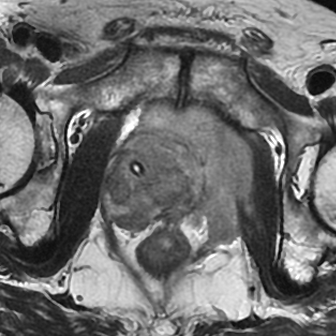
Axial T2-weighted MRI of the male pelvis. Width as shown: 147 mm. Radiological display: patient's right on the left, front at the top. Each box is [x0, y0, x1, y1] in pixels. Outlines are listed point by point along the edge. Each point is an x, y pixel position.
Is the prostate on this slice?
Yes.
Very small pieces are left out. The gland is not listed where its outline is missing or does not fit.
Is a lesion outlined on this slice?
Yes, 4 separate areas.
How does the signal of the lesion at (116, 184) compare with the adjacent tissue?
Mildly hypointense.
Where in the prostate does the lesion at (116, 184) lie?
In the right posterior gland.
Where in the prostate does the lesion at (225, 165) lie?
In the left side of the gland, crossing the midline, in 3 parts on this slice.
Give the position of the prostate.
Outline 155,96 212,100 235,118 259,151 262,184 244,227 245,238 210,259 194,258 203,231 199,219 143,235 121,234 103,220 102,168 136,127 143,103.
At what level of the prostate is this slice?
Mid-gland.
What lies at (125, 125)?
The periprostatic fat.